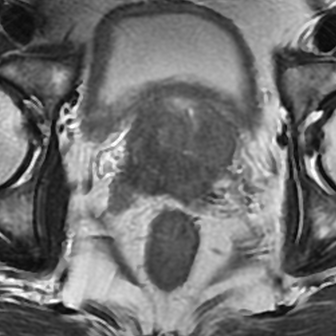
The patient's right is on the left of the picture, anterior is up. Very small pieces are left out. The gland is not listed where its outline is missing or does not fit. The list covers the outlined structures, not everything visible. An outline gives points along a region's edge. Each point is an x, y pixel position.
- Axial T2W image from a prostate MRI.
- The prostate is at outline 163,91 189,91 229,113 240,134 232,175 200,201 147,203 128,223 110,224 98,211 100,186 121,159 129,119.
- The periprostatic fat appears in 2 pieces: outline 113,128 123,129 122,152 96,193 100,231 88,238 68,239 70,205 63,148 76,131 102,141; outline 278,105 284,109 280,147 285,219 279,232 259,235 232,183 239,171 243,128 264,120. It lies on both sides of the gland.
- The lesion lies in the right posterior gland: outline 146,160 159,161 165,166 169,176 165,192 158,196 138,195 126,215 121,218 108,216 104,208 108,184 114,176 131,172.